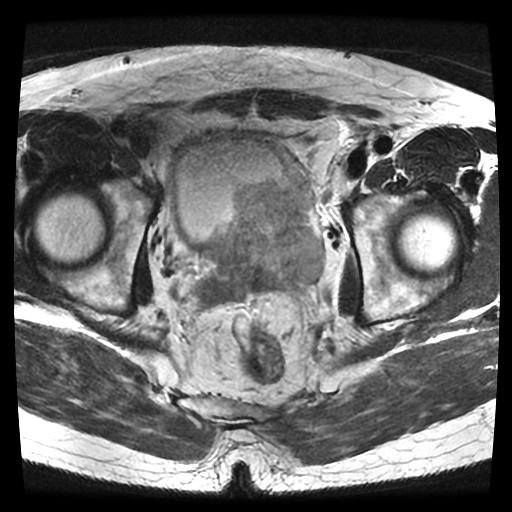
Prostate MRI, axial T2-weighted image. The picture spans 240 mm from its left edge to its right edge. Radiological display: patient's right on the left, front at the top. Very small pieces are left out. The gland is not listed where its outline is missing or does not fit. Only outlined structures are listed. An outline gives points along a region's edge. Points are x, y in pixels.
Findings: The lesion lies in the prostate region, mostly left of the midline, in 2 parts on this slice: outline (249, 265) (284, 271) (286, 288) (214, 312) (193, 306) (192, 289) (207, 273) (219, 266) (225, 270); outline (290, 179) (312, 187) (315, 218) (327, 244) (321, 279) (313, 284) (302, 283) (282, 266) (233, 258) (222, 251) (225, 236) (235, 227) (237, 194) (250, 184) (282, 184).